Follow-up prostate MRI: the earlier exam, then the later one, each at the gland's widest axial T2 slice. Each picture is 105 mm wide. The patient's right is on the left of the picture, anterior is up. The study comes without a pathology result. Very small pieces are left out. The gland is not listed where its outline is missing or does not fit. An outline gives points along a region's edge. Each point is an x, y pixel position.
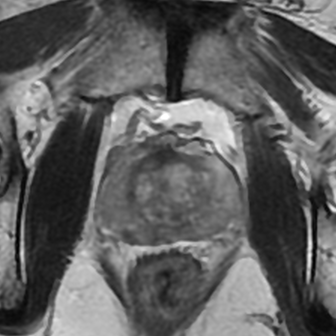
The prostate gland is at outline (164, 130) (210, 137) (241, 179) (246, 213) (214, 240) (168, 249) (102, 240) (92, 215) (108, 148).
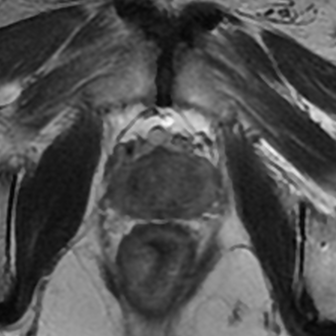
The prostate gland is at outline (154, 131) (194, 140) (227, 174) (226, 199) (207, 219) (145, 227) (120, 219) (105, 203) (105, 155).
- The gland's cross-section is smaller on the later exam: 48 x 37 mm, then 38 x 29 mm (transverse x anteroposterior).